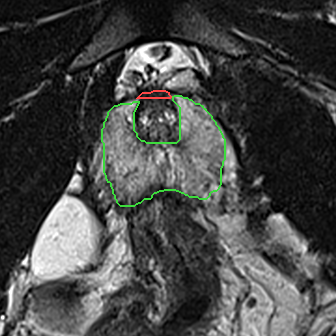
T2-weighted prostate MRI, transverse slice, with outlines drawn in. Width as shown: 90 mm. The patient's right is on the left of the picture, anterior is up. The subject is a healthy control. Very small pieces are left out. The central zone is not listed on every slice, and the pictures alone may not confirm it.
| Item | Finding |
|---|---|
| Red | anterior fibromuscular stroma (AFMS) |
| Green | peripheral zone (PZ) |